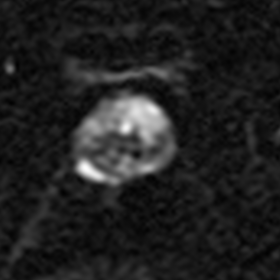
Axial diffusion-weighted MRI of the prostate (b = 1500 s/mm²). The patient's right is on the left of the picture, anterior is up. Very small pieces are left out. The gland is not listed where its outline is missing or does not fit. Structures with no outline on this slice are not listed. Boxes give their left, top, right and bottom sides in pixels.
- Position of the prostate gland: box left=68, top=89, right=182, bottom=183.
- The lesion lies in the gland on both sides of the midline, in 2 parts on this slice: box left=75, top=151, right=107, bottom=174; box left=110, top=99, right=175, bottom=157. It takes up about 45% of the gland's cross-section. Relative to the tissue around it, it is markedly hyperintense.